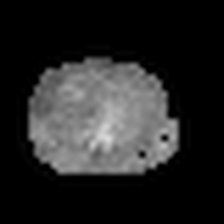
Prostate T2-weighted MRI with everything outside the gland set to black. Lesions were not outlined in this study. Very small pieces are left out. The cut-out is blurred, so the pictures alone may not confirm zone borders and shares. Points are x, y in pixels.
Picture 1. Central gland: (97, 105).
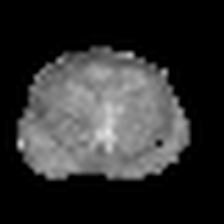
Picture 2. The central gland is at (109, 104).
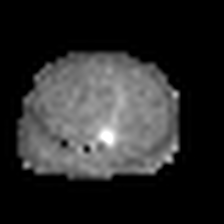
Picture 3. Position of the central gland: (107, 101).
- The central gland accounts for about 75% of the outlined gland volume.